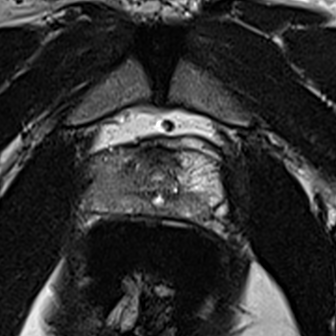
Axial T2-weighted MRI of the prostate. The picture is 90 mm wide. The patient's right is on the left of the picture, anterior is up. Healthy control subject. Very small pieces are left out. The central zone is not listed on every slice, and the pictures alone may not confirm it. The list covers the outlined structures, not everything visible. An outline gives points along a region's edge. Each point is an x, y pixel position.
- The peripheral zone (PZ) lies on both sides: on the right at outline 110,156 125,158 131,183 145,197 145,204 132,212 107,212 93,200 97,169; on the left at outline 176,152 197,152 218,171 218,200 206,214 186,214 176,202 186,187.
- The transition zone (TZ) is at outline 140,156 166,156 173,160 183,170 181,189 173,197 152,197 144,193 132,181 132,170.
- Anterior fibromuscular stroma: outline 145,145 166,145 173,150 173,154 169,156 132,155.
- On this slice the prostate is 33 mm wide and 19 mm front to back.
- The transition zone makes up about 25% of the gland's cross-section.
- The peripheral zone has higher T2 signal than the transition zone.